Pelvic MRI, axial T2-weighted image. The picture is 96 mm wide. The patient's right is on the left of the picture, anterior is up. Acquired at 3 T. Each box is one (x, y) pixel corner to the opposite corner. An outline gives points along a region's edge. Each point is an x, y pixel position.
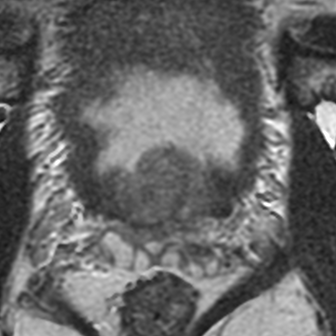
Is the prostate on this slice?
Yes.
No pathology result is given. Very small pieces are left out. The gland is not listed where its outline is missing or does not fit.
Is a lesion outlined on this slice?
No.
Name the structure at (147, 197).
The prostate.
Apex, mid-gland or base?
Base.